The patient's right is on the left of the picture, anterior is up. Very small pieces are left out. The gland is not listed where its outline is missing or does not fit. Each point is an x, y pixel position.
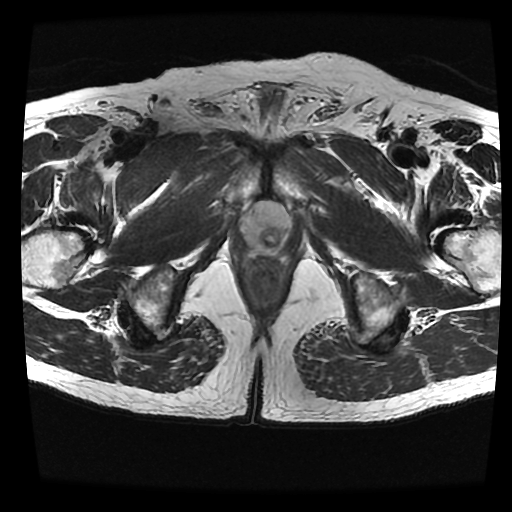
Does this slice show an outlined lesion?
Yes, one.
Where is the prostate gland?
(269, 227).
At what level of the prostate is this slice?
Apex.
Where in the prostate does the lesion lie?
In the anterior gland on both sides of the midline.
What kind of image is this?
Prostate MRI, axial T2-weighted image.
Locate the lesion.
(265, 214).